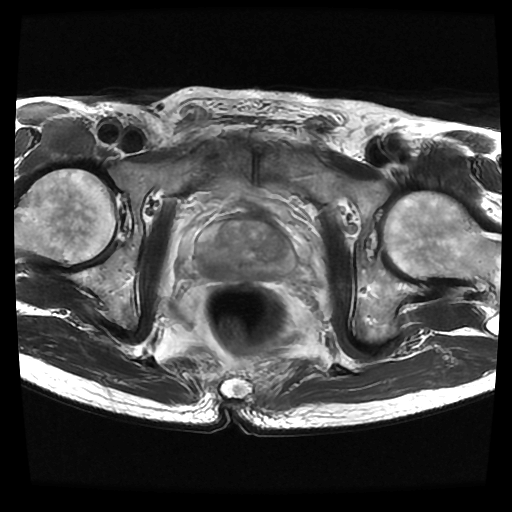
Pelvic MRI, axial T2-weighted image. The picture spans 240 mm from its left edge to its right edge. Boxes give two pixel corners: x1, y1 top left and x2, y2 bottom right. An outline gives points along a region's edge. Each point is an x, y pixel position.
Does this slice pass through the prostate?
Yes.
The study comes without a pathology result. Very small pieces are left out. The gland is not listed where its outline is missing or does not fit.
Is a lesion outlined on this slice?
Yes, one.
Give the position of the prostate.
Box x1=187 y1=211 x2=302 y2=291.
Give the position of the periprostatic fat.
Outline 221,177 245,177 255,184 267,180 284,181 307,190 317,200 332,241 334,313 331,320 323,319 289,288 305,269 304,252 293,231 271,214 235,205 209,210 192,224 186,237 183,286 161,309 161,258 173,209 187,191.
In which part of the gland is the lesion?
In the right posterior gland, crossing the midline.
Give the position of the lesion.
Box x1=193 y1=240 x2=270 y2=286.
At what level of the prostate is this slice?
Mid-gland.